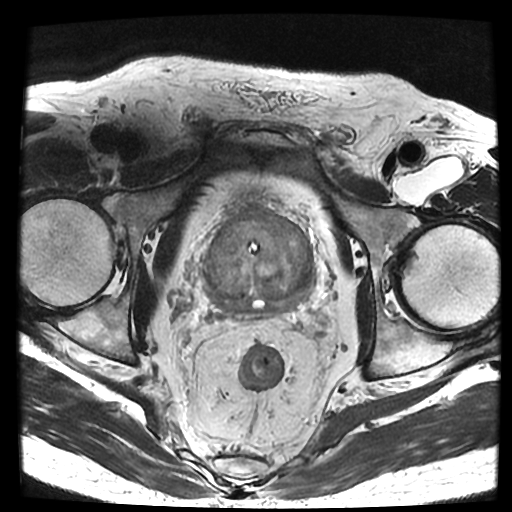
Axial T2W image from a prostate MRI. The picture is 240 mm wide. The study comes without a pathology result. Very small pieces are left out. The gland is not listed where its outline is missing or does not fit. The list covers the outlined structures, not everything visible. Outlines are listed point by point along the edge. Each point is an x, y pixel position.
Prostate: outline (246, 202) (284, 212) (314, 249) (312, 287) (299, 306) (270, 319) (228, 315) (212, 298) (205, 280) (215, 235). Position of the central gland: outline (250, 210) (284, 219) (304, 240) (308, 276) (285, 299) (237, 301) (214, 287) (216, 239) (234, 216). The periprostatic adipose tissue is at outline (240, 170) (292, 177) (314, 187) (320, 194) (336, 247) (342, 289) (318, 310) (303, 312) (317, 275) (318, 260) (311, 240) (290, 216) (255, 203) (242, 204) (227, 215) (207, 246) (200, 274) (212, 301) (212, 310) (193, 320) (186, 320) (172, 310) (169, 300) (171, 270) (191, 206) (215, 179). It lies anterior to and on both sides of the gland. No lesion is outlined on this slice. The gland measures 51 mm transverse by 54 mm anteroposterior on this slice. The central gland makes up about 70% of the gland's cross-section.